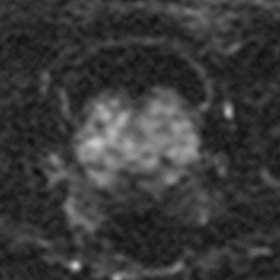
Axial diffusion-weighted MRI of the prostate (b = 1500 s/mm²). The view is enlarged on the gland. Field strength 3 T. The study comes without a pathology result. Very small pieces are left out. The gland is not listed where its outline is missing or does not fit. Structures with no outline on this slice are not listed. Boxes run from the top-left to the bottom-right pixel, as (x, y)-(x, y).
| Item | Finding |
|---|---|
| Prostate gland | box (65, 90)-(205, 198) |
| Lesion | none outlined |